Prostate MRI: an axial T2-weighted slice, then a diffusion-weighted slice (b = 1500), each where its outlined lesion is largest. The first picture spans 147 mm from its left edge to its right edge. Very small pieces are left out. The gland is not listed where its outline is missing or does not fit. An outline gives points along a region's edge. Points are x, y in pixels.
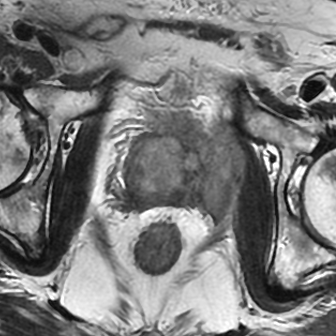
T2: lesion at outline 179,109 205,120 209,135 216,119 227,121 245,153 246,178 220,227 212,227 198,208 169,208 159,202 181,181 183,155 177,140 157,134 157,125.
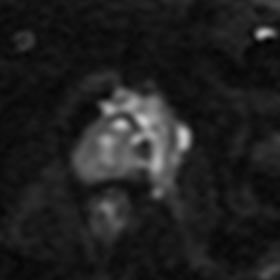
DWI: lesion at outline 125,84 161,91 189,127 182,164 164,182 148,181 144,154 128,128 97,127 97,112 103,109 107,92.
The lesion outlined on T2 is in the left side of the gland, crossing the midline and measures 55 x 39 mm. The lesion outlined on DWI is in the left side of the gland, crossing the midline. It is mildly hypointense on T2 and hyperintense on DWI.